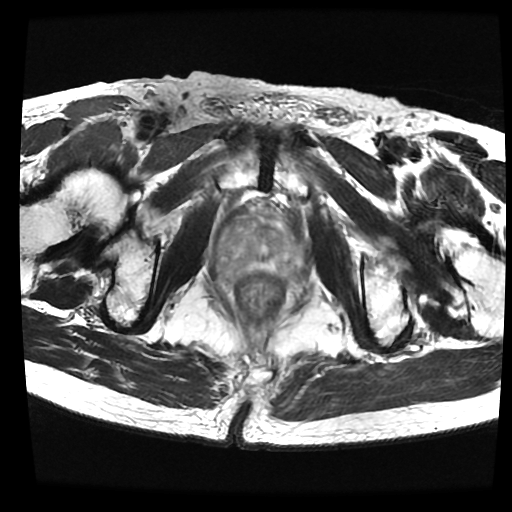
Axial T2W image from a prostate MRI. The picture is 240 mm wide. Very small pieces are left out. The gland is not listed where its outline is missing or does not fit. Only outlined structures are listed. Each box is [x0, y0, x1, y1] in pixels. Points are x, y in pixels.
Prostate: box [212, 196, 313, 287]. Position of the central gland: (262, 242). Periprostatic fat: (275, 195). It is outlined anterior to the prostate. Anterior midline fat thickness: 4 mm. No lesion is outlined on this slice.